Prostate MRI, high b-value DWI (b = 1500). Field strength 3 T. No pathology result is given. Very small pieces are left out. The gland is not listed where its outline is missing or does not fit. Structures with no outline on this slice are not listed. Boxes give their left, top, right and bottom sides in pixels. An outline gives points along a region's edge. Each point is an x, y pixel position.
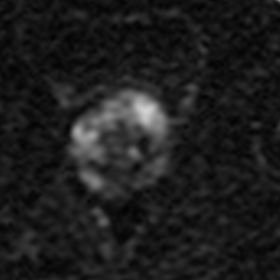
The prostate gland is at box left=64, top=79, right=172, bottom=200. The lesion (gland on both sides of the midline): outline (130, 96) (149, 100) (162, 120) (162, 140) (143, 144) (125, 132) (115, 132) (107, 146) (107, 177) (92, 180) (78, 167) (71, 133). It occupies about 35% of the gland on this slice. It is markedly hyperintense to the adjacent prostate tissue.